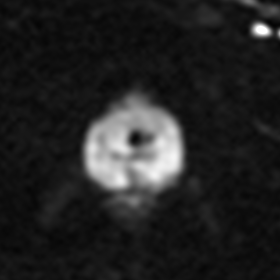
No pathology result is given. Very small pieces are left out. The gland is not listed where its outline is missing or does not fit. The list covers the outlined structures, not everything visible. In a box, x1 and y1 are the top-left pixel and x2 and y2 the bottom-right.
Findings: DWI of the prostate at b = 1500 s/mm², axial slice. The prostate gland is at box x1=84 y1=93 x2=185 y2=204. The lesion is in the left side of the gland, at box x1=131 y1=118 x2=174 y2=186. It is hyperintense to the adjacent prostate tissue.